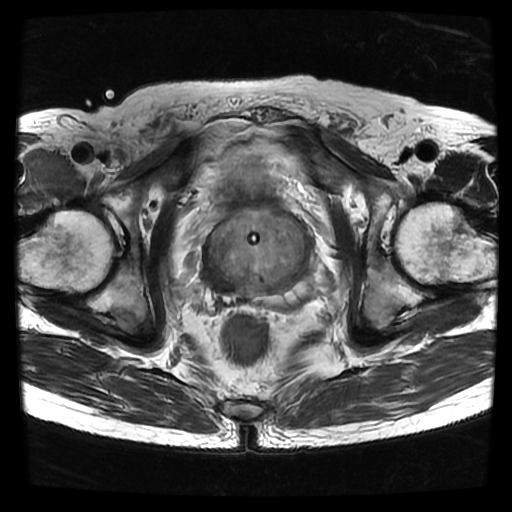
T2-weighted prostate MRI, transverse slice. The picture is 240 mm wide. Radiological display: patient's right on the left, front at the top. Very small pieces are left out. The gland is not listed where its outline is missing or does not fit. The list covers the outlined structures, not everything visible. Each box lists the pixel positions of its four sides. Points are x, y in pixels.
Findings: The slice passes through the prostate at the mid-gland. Prostate gland: box left=195, top=198, right=319, bottom=303. Position of the central gland: (258, 249). The periprostatic adipose tissue appears in 2 pieces: (200, 211); (299, 197). It lies on both sides of the gland. The lesion lies in the right posterior peripheral zone: (208, 277). Size on this slice: 20 x 10 mm. Relative to the tissue around it, it is markedly hypointense. The gland measures 58 mm transverse by 49 mm anteroposterior on this slice. The central gland makes up about 60% of the gland's cross-section.